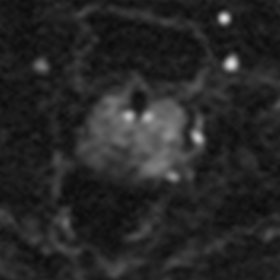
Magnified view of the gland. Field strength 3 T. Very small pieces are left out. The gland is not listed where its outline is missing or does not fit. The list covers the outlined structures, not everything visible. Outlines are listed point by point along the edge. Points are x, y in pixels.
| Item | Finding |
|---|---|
| Study | DWI of the prostate at b = 1500 s/mm², axial slice |
| Prostate gland | outline 125,83 136,92 173,92 196,106 199,167 182,187 153,197 104,194 83,184 66,164 63,131 69,118 91,96 |
| Lesion | none outlined |